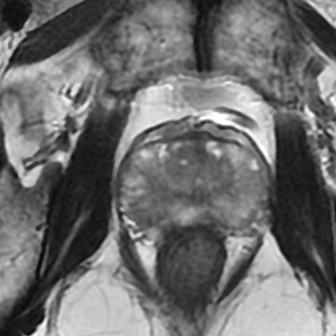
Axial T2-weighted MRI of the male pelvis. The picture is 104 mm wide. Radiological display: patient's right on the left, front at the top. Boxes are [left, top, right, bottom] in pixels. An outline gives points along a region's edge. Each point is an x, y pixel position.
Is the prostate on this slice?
Yes.
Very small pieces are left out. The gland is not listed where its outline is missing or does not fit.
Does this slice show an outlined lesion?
Yes, two separate areas.
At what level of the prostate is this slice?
Mid-gland.
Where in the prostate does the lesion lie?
In the anterior central gland on both sides of the midline, in 2 parts on this slice.
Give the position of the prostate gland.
Box [117, 118, 273, 240].
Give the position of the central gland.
Box [158, 139, 241, 204].
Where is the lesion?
Box [165, 148, 203, 189]; box [214, 151, 232, 187].
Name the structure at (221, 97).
The periprostatic fat.